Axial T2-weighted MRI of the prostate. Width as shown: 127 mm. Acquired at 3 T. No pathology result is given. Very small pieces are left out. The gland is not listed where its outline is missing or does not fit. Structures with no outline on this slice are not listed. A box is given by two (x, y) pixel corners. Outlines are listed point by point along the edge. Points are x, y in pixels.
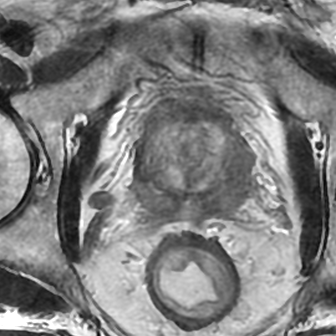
This slice is at the mid-gland. Position of the prostate: box (132, 99)-(256, 220). Periprostatic fat: outline (203, 75) (234, 75) (259, 80) (266, 86) (285, 122) (300, 229) (249, 231) (232, 225) (229, 217) (246, 207) (253, 190) (255, 152) (222, 109) (195, 100) (170, 99) (149, 116) (132, 169) (132, 186) (139, 202) (157, 214) (163, 225) (99, 251) (98, 238) (108, 216) (105, 212) (93, 223) (83, 250) (76, 235) (77, 203) (90, 177) (97, 145) (123, 93) (137, 82) (174, 82). It is outlined anterior to and on both sides of the prostate. In the midline the fat in front of the gland is 9 mm thick. Fat-to-gland area ratio on this slice: about 1.4. The lesion is in the left side of the gland, at outline (225, 134) (236, 135) (253, 154) (249, 190) (244, 200) (233, 208) (202, 215) (208, 199) (225, 182). Size on this slice: 33 x 15 mm. It is mildly hypointense to the adjacent prostate tissue. The gland measures 47 mm transverse by 45 mm anteroposterior on this slice.